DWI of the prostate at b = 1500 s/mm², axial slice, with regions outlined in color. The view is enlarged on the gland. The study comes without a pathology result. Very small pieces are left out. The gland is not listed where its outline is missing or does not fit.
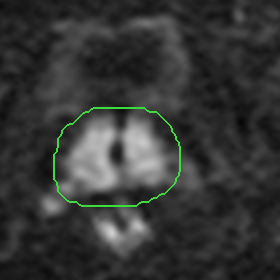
Outlines: The green line outlines the prostate.